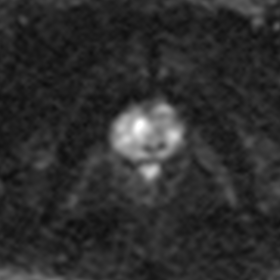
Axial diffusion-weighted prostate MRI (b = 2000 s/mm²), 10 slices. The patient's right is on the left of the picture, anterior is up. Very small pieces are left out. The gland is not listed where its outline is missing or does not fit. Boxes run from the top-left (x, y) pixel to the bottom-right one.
Picture 1. Position of the prostate: box (96, 89) to (186, 170). Lesion 1 is in the right side of the gland, at box (118, 111) to (158, 147).
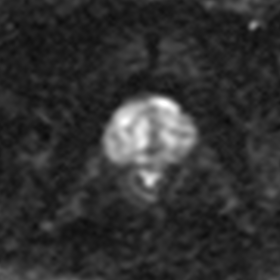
Picture 2. Prostate: box (93, 86) to (205, 173). Lesion 1 is in the right side of the gland, crossing the midline, at box (124, 104) to (158, 160).
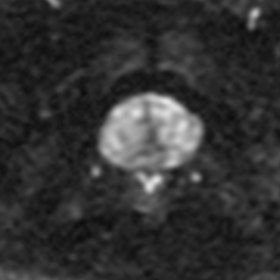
Picture 3. The prostate is at box (93, 83) to (208, 170).
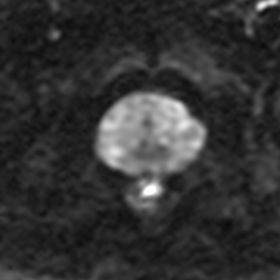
Picture 4. Position of the prostate: box (93, 89) to (208, 176). Lesion 2 (gland on both sides of the midline): box (105, 95) to (199, 166).
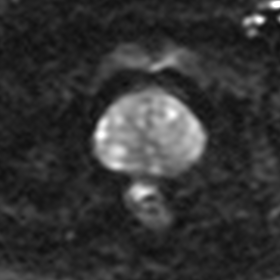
Picture 5. Prostate: box (84, 79) to (211, 173).
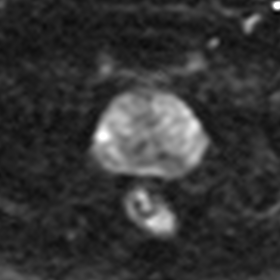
Picture 6. Prostate: box (87, 83) to (211, 182).
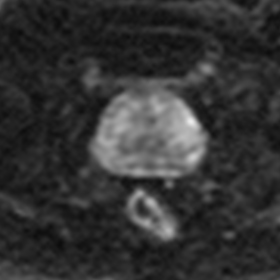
Picture 7. The prostate is at box (90, 79) to (208, 179). Lesion 3 (gland on both sides of the midline, in 2 parts on this slice): box (99, 92) to (149, 173); box (152, 89) to (202, 166).
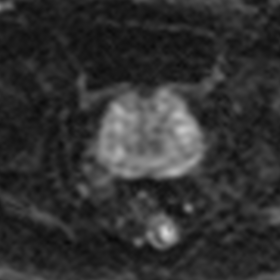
Picture 8. The prostate is at box (93, 83) to (208, 182). Lesion 3 is in the gland on both sides of the midline, at box (102, 89) to (199, 176).
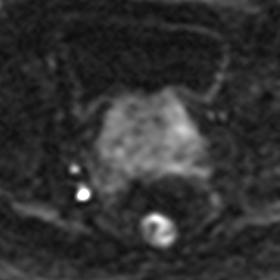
Picture 9. Position of the prostate: box (90, 83) to (211, 185).
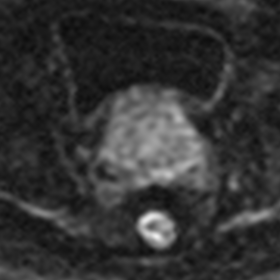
Picture 10. Prostate: box (90, 83) to (224, 197).
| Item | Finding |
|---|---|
| Gland | largest cross-section on picture 10 |
| Lesion 1 | right side of the gland, crossing the midline; pictures 1 to 2, largest on picture 2; hyperintense to the adjacent tissue on picture 2 |
| Lesion 2 | gland on both sides of the midline; picture 4 |
| Lesion 3 | gland on both sides of the midline; pictures 7 to 8 |